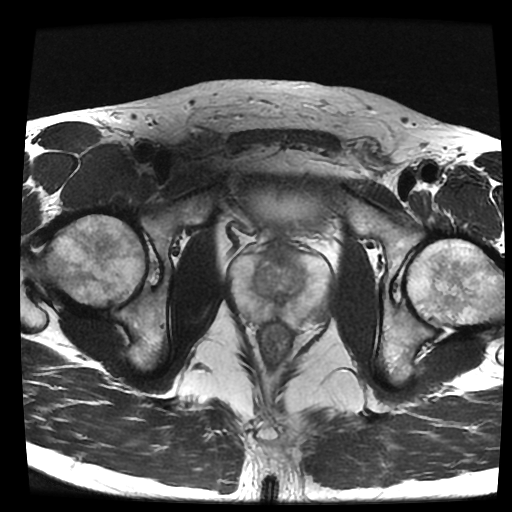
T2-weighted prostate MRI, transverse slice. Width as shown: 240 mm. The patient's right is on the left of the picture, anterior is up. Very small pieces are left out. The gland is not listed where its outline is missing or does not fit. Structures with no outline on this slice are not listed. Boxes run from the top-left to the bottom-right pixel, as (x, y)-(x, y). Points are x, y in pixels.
Findings: Prostate: box (230, 238)-(334, 328). Central gland: (280, 276). Periprostatic adipose tissue: (232, 230). It is outlined anterior to and on both sides of the prostate. Its area is about 0.4 times that of the gland on this slice. This slice has no outlined lesion.